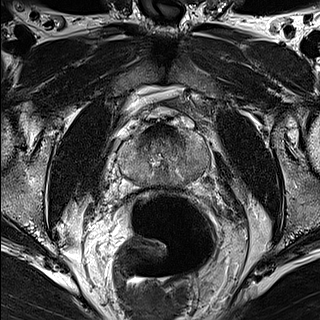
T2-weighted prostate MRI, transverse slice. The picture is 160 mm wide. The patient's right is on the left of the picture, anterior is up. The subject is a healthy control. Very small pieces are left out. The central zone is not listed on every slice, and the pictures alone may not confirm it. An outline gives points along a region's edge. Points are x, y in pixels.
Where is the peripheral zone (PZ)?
Outline 134,133 141,136 140,154 151,165 150,178 142,186 136,185 123,173 121,163 121,149; outline 181,128 199,134 209,150 211,166 204,177 193,183 186,183 181,179 176,167 186,155 186,146 180,134.
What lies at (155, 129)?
The anterior fibromuscular stroma (AFMS).
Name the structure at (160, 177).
The central zone (CZ).
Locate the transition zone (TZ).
Outline 159,133 177,134 183,139 185,157 177,165 161,166 143,156 141,144 144,139.